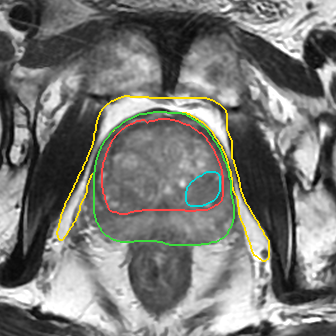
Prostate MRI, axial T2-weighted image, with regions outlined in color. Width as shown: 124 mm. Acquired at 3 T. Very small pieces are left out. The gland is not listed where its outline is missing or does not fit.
- The red line outlines the central gland.
- Outlined in yellow: the periprostatic fat.
- Green: the prostate.
- The cyan line outlines a lesion in the left posterior central gland.
The lesion is mildly hypointense to the adjacent prostate tissue. On this slice the prostate is 51 mm wide and 48 mm front to back.